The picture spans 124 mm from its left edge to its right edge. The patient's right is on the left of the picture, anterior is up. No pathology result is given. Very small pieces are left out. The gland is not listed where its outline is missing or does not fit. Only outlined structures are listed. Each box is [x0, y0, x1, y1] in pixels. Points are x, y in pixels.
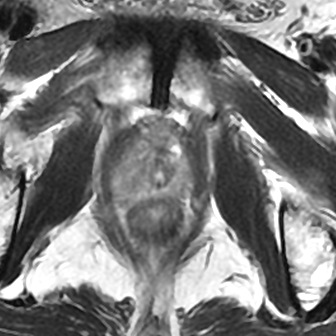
Findings: Prostate MRI, axial T2-weighted image. Level: apex. Prostate gland: box [101, 116, 206, 206]. The central gland is at (155, 156). Position of the periprostatic adipose tissue: (133, 110). It is outlined anterior to the prostate. No lesion is outlined on this slice.